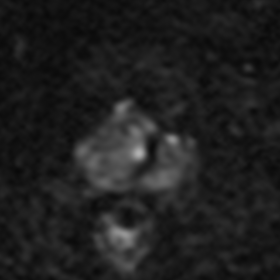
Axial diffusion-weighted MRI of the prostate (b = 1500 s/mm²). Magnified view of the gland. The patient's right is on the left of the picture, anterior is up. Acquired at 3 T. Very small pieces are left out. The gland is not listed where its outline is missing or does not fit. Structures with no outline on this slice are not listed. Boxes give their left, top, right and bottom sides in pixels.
Position of the prostate: box left=70, top=94, right=196, bottom=200. No lesion is outlined on this slice.